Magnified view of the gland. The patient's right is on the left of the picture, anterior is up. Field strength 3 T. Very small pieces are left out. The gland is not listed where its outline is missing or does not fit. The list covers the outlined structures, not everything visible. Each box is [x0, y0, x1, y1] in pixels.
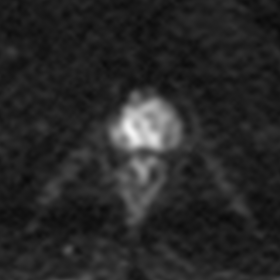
Findings: Prostate MRI, high b-value DWI (b = 1500). Prostate: box [106, 85, 192, 163]. The lesion lies in the right side of the gland: box [113, 115, 151, 153]. It is markedly hyperintense to the adjacent prostate tissue.